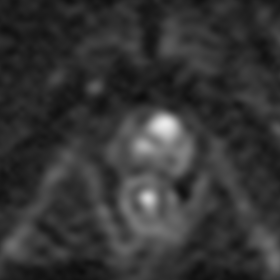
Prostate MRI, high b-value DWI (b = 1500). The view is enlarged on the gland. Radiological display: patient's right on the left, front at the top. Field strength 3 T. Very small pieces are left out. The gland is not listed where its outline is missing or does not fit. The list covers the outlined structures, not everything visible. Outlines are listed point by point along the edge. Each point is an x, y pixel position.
Findings: The prostate gland is at outline 138,87 176,87 206,107 212,160 195,186 157,191 89,167 84,141 94,116. The lesion is in the left anterior gland, crossing the midline, at outline 155,91 177,92 186,102 193,126 181,144 151,145 135,132 141,99. It is markedly hyperintense to the adjacent prostate tissue.